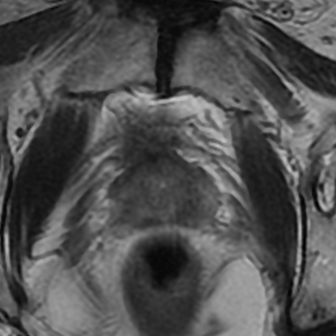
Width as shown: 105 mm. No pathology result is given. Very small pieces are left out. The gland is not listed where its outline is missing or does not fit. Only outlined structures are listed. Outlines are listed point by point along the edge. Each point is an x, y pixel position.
Findings: Axial T2-weighted MRI of the prostate. The prostate gland is at outline 166,150 221,176 224,222 213,230 148,228 129,240 103,237 105,181 132,160. Position of the periprostatic adipose tissue: outline 127,86 151,95 194,90 208,95 225,112 237,134 262,224 260,237 232,231 228,195 206,164 176,149 140,146 112,165 86,250 54,256 39,253 40,235 100,106 113,90. It lies anterior to and on both sides of the gland. No lesion is outlined on this slice. The gland measures 39 mm transverse by 27 mm anteroposterior on this slice.